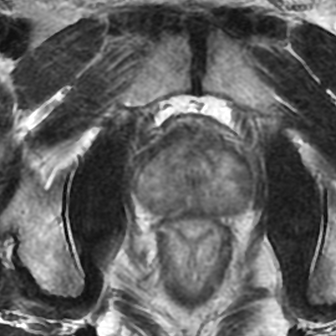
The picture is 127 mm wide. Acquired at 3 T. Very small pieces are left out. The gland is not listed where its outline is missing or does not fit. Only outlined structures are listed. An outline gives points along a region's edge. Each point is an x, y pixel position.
Findings: Axial T2W image from a prostate MRI. Prostate: outline 178,112 211,114 254,148 264,176 256,207 226,221 173,226 143,217 128,187 136,151. Position of the periprostatic adipose tissue: outline 173,89 190,89 196,93 231,97 244,113 245,133 239,134 210,115 196,113 175,114 153,125 151,123 153,102 161,94. It is outlined anterior to the prostate. The lesion (posterior gland on both sides of the midline, in 2 parts on this slice): outline 158,195 171,199 186,195 189,206 168,217 151,216 146,211 147,202; outline 231,166 247,166 254,171 258,185 252,202 238,202 233,187 225,179 225,170. It is mildly hypointense to the adjacent prostate tissue. The gland measures 50 mm transverse by 42 mm anteroposterior on this slice.